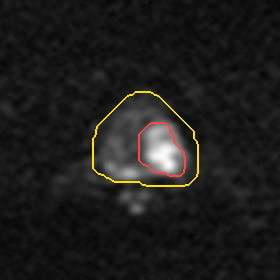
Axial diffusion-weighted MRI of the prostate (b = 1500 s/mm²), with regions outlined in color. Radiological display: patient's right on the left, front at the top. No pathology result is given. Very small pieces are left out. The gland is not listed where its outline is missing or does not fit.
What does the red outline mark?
A lesion in the left side of the gland.
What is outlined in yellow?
The prostate.